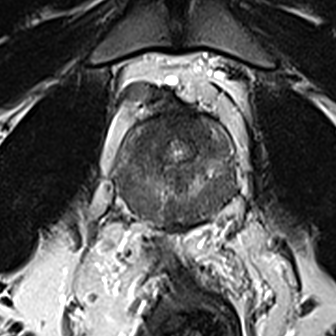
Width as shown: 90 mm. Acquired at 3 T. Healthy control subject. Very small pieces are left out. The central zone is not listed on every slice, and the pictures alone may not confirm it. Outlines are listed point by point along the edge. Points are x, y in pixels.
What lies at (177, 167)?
The transition zone (TZ).
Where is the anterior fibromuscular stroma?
Outline (173, 115) (199, 119) (205, 126) (206, 136) (199, 140) (186, 140) (158, 130) (158, 121).
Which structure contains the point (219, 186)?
The peripheral zone (PZ).
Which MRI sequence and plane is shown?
T2-weighted prostate MRI, transverse slice.
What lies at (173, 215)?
The central zone (CZ).